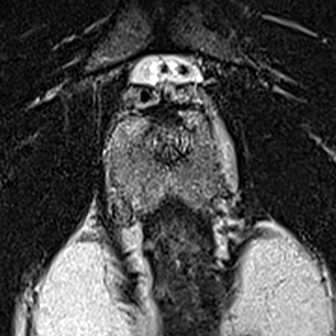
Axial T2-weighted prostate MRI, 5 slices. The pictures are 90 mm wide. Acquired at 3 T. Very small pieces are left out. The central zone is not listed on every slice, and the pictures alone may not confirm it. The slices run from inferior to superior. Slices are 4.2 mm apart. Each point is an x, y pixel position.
Picture 1. Position of the peripheral zone (PZ): (146, 184).
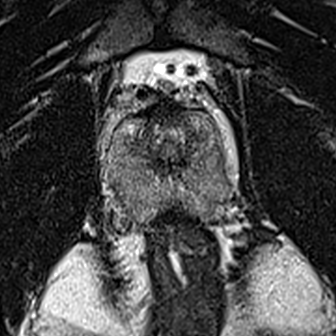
Picture 2. The peripheral zone (PZ) lies on both sides: on the right at (143, 195); on the left at (204, 184).
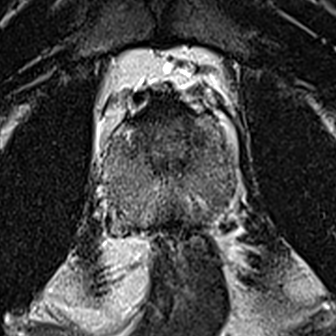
Picture 3. Peripheral zone (PZ): right part (140, 191); left part (210, 185).
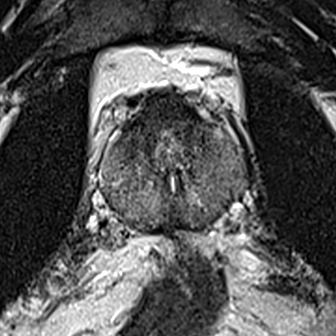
Picture 4. Peripheral zone (PZ): right part (133, 188); left part (216, 182).
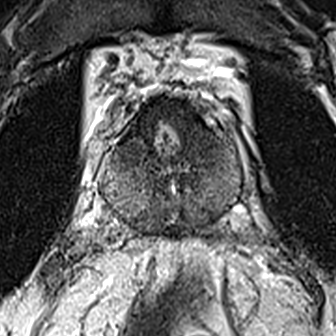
Picture 5. Position of the central zone (CZ): (177, 215).
At its widest the gland measures about 38 mm transverse by 34 mm anteroposterior. The transition zone accounts for about 25% of the outlined gland volume. About 60% of the outlined gland is peripheral zone.